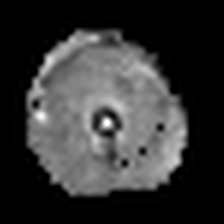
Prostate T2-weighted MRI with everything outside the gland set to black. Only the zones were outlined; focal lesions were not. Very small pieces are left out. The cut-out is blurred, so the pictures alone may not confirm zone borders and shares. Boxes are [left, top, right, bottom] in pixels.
Picture 1. The central gland is at box [33, 29, 169, 166].
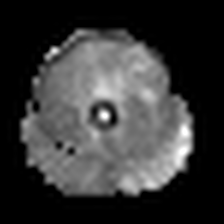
Picture 2. The central gland is at box [33, 29, 169, 166].
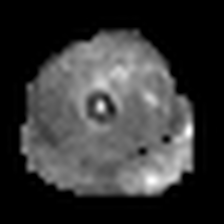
Picture 3. The central gland is at box [27, 29, 181, 166].
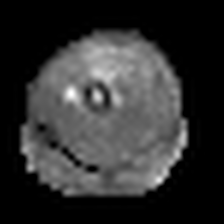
Picture 4. Central gland: box [27, 29, 181, 172].
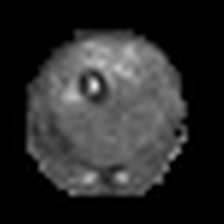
Picture 5. Central gland: box [27, 29, 187, 172].
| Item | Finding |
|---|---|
| Central gland | about 70% of the outlined gland |
| Peripheral zone | about 30% of the outlined gland |